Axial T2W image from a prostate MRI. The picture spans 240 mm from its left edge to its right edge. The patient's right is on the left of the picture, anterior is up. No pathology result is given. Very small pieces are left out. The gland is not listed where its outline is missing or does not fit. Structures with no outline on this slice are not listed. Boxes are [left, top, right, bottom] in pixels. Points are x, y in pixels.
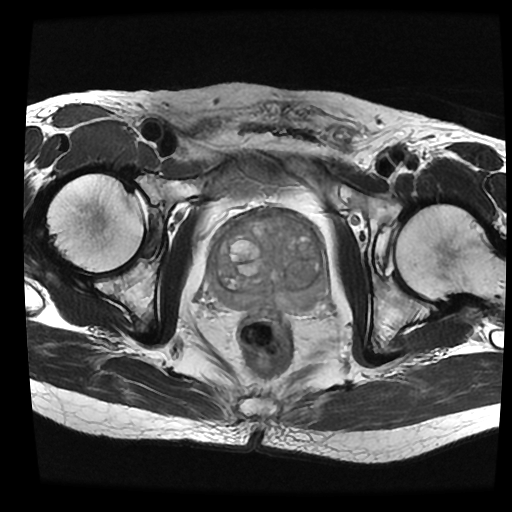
Level: mid-gland. The prostate is at box [207, 210, 330, 316]. Central gland: (268, 254). Position of the periprostatic adipose tissue: (307, 204). It lies anterior to and on both sides of the gland. Anterior midline fat thickness: 8 mm. Fat-to-gland area ratio on this slice: about 0.6. No lesion is outlined on this slice. The gland measures 58 mm transverse by 50 mm anteroposterior on this slice.